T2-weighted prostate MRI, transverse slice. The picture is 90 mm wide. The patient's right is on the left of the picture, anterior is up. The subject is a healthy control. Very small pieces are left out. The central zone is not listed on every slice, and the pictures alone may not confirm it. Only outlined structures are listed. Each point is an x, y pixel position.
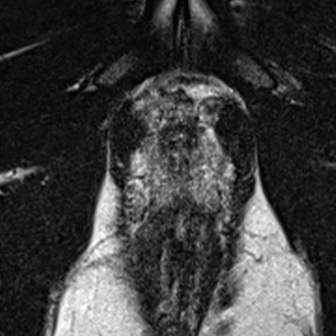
- Peripheral zone (PZ): right part (154, 186); left part (211, 185).
- Transition zone (TZ): (178, 157).
- Anterior fibromuscular stroma: (186, 130).
- The transition zone makes up about 25% of the gland's cross-section.
- The peripheral zone has higher T2 signal than the transition zone.